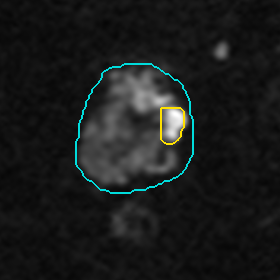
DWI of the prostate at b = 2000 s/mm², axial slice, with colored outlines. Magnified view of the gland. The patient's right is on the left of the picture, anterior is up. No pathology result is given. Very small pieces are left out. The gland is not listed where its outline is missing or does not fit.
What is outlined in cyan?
The prostate gland.
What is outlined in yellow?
A lesion in the left side of the gland.
Relative to the tissue around it, the lesion is markedly hyperintense.